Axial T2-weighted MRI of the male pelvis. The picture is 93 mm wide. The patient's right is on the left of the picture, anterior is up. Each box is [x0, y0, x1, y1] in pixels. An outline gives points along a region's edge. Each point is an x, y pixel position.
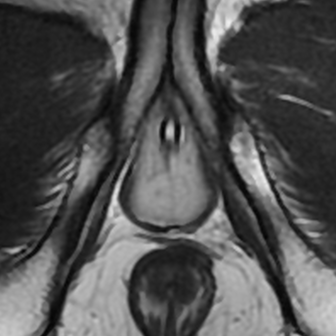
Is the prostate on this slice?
The prostate is not on this slice. The slice is inferior to the prostate apex.